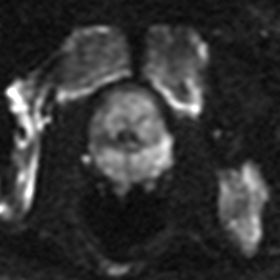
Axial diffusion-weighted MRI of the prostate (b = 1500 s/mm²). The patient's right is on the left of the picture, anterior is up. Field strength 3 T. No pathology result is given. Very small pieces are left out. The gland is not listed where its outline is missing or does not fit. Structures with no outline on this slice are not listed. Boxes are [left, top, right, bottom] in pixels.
The prostate is at box [80, 78, 177, 183]. The lesion is in the posterior gland on both sides of the midline, at box [87, 135, 170, 175]. It takes up about 30% of the gland's cross-section. It is hyperintense to the adjacent prostate tissue.